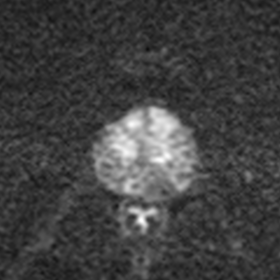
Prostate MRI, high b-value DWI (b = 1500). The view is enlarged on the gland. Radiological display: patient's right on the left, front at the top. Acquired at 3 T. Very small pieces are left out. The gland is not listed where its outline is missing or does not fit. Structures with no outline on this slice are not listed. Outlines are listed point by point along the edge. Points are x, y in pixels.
Prostate gland: outline (137, 100) (176, 102) (198, 124) (198, 175) (177, 204) (143, 205) (126, 200) (109, 190) (93, 167) (90, 157) (93, 140). The lesion (right posterior gland, crossing the midline): outline (110, 158) (137, 158) (156, 163) (170, 177) (172, 188) (143, 193) (121, 190) (107, 176).